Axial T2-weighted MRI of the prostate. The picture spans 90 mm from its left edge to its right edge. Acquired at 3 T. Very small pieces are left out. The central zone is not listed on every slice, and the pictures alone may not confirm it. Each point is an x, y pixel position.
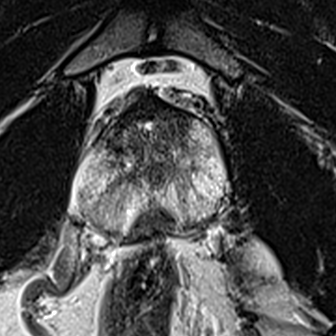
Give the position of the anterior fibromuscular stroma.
(175, 112).
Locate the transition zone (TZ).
(153, 148).
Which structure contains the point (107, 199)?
The peripheral zone (PZ).